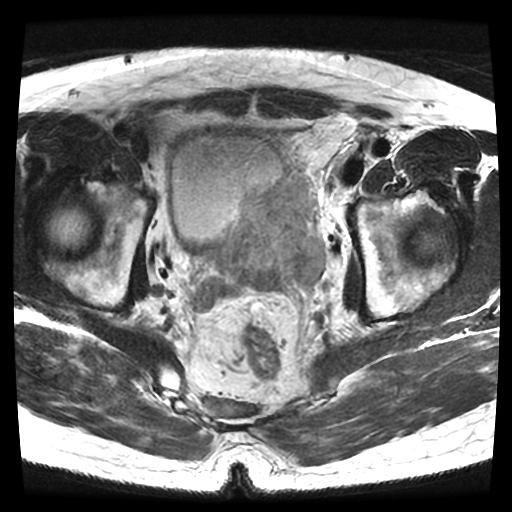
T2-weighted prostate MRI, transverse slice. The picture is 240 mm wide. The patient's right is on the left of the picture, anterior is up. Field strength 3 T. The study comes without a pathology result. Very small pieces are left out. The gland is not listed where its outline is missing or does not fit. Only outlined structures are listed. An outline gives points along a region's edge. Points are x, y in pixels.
The lesion lies in the prostate region, mostly left of the midline, in 2 parts on this slice: outline 207,271 226,280 242,280 248,286 246,294 241,298 221,299 210,315 194,314 191,309 193,290; outline 286,170 303,171 314,182 331,243 326,278 309,291 253,287 231,274 218,258 234,209.